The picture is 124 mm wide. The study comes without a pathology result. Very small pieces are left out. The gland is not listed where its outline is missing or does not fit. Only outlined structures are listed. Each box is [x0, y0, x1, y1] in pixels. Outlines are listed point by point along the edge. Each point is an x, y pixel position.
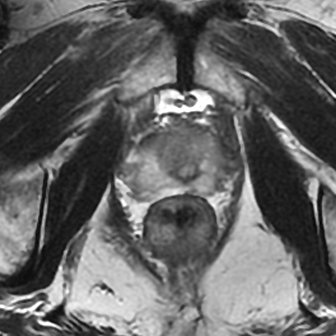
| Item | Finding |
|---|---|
| Study | T2-weighted prostate MRI, transverse slice |
| Prostate gland | box [115, 120, 232, 204] |
| Central gland | box [155, 127, 209, 183] |
| Periprostatic adipose tissue | outline 157,84 175,85 181,89 207,87 215,93 218,106 211,107 205,116 169,121 154,118 150,113 150,91; anterior to the gland |
| Lesion | right anterior gland; box [136, 127, 164, 149]; 12 x 7 mm; mildly hypointense to the adjacent tissue |
| Gland size | 43 x 31 mm (transverse x anteroposterior) |